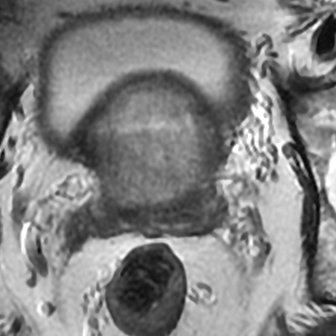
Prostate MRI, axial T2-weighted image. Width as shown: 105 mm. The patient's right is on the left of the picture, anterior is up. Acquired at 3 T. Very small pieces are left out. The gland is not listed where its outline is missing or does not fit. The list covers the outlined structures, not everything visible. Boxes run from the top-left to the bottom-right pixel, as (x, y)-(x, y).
- Level: base.
- The prostate gland is at box (86, 76)-(226, 222).
- No lesion is outlined on this slice.